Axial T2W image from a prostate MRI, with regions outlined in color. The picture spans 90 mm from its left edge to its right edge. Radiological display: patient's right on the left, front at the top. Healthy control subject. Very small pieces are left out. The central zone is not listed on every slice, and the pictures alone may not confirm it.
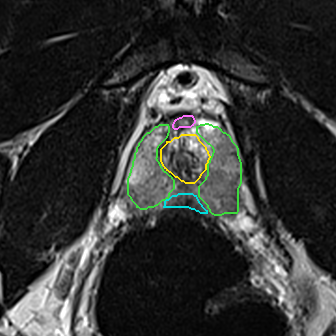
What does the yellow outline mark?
The transition zone.
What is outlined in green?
The peripheral zone (PZ).
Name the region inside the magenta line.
The anterior fibromuscular stroma.
On this slice the prostate is 31 mm wide and 27 mm front to back.